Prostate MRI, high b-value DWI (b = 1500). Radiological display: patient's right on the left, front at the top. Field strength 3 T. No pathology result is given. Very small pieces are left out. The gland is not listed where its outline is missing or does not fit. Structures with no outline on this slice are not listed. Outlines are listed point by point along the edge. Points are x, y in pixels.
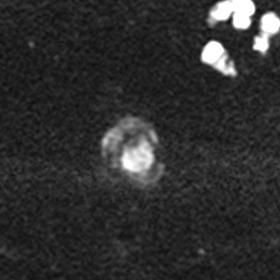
- The prostate is at outline (124, 111) (149, 115) (163, 135) (163, 156) (168, 163) (168, 181) (157, 194) (137, 194) (117, 187) (109, 179) (100, 161) (96, 148) (98, 132) (113, 117).
- The lesion lies in the left side of the gland, crossing the midline: outline (139, 134) (148, 134) (153, 139) (155, 165) (146, 174) (132, 174) (120, 166) (118, 156) (122, 147) (126, 143) (133, 143). It takes up about 25% of the gland's cross-section. It is markedly hyperintense to the adjacent prostate tissue.